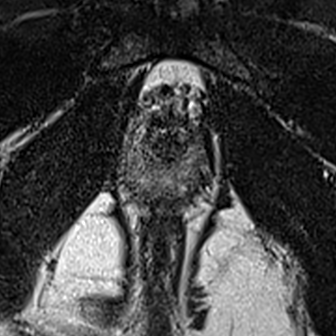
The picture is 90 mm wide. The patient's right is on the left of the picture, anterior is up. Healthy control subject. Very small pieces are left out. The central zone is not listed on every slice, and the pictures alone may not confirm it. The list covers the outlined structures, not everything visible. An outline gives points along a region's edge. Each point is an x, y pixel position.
T2-weighted prostate MRI, transverse slice. The peripheral zone is at outline 140,129 163,159 184,155 195,137 204,134 208,169 196,198 161,204 132,187 126,177 126,155. Position of the anterior fibromuscular stroma: outline 167,118 176,118 186,122 187,127 180,127 178,125 154,125 154,122 159,122.